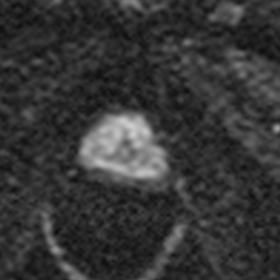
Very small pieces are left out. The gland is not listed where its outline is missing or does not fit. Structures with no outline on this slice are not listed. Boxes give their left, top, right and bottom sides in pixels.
Findings: Axial diffusion-weighted MRI of the prostate (b = 1500 s/mm²). The prostate is at box left=69, top=102, right=186, bottom=202. The lesion lies in the left side of the gland: box left=120, top=131, right=175, bottom=191. It takes up about 25% of the gland's cross-section.